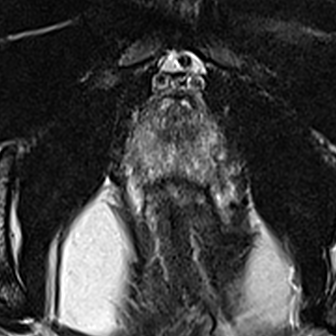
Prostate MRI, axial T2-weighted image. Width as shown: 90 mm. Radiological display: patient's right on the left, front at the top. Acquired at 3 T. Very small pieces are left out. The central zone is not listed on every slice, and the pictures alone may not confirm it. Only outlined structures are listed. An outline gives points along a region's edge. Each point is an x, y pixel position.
- The peripheral zone is at outline 195,99 219,127 219,152 212,177 191,181 184,175 161,175 154,182 137,180 128,168 135,110 140,107 146,125 162,141 188,141 204,132.
- The transition zone (TZ) is at outline 156,97 191,103 203,117 201,134 189,142 154,135 141,112.
- Position of the anterior fibromuscular stroma: outline 165,93 183,93 190,98 185,98 182,100 161,98.
- On this slice the prostate is 25 mm wide and 24 mm front to back.
- The peripheral zone has higher T2 signal than the transition zone.